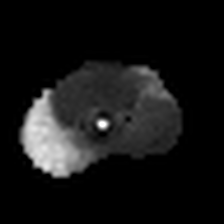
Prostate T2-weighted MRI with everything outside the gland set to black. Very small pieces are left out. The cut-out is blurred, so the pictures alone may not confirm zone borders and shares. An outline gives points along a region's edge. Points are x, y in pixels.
Picture 1. The peripheral zone is at outline 132,66 157,71 182,110 182,133 172,149 140,159 112,154 69,177 53,177 34,167 19,141 24,114 33,101 50,90 53,111 72,130 110,135 131,119 140,104 140,78 128,68.
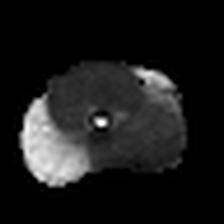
Picture 2. The peripheral zone is at outline 132,66 162,71 177,86 187,122 181,163 159,173 107,168 61,187 34,177 19,146 29,104 45,95 52,123 73,135 119,130 145,93.
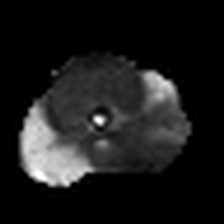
Picture 3. Position of the peripheral zone: outline 146,69 177,86 192,123 182,152 162,173 87,174 52,188 19,167 18,134 35,99 51,91 53,119 68,134 110,134 143,110.
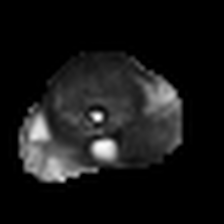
Picture 4. Peripheral zone: outline 142,67 163,76 182,101 182,143 161,163 103,168 63,182 40,182 25,172 19,130 35,103 64,135 114,135 144,110.
{"central gland": "about 40% of the outlined gland"}